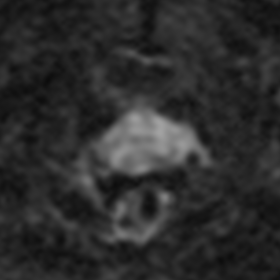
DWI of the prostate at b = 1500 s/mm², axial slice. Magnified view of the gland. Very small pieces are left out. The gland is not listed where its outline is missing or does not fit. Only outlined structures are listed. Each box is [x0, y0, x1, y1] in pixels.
{"prostate gland": "box [83, 102, 223, 179]", "lesion": "none outlined"}